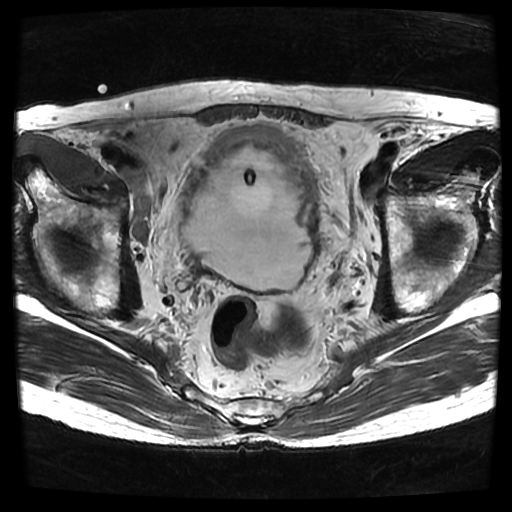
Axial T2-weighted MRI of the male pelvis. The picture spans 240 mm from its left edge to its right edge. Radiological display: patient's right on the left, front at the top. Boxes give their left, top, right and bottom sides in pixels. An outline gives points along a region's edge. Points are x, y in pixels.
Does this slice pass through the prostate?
The prostate is not on this slice. The slice is superior to the prostate base.